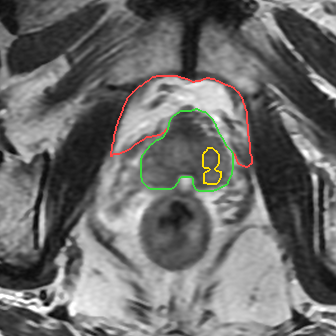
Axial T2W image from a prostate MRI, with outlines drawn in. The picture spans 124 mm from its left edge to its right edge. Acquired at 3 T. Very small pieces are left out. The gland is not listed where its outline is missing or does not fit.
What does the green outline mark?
The prostate gland.
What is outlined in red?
The periprostatic fat.
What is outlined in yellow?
A lesion in the left posterior gland.
This slice is at the mid-gland.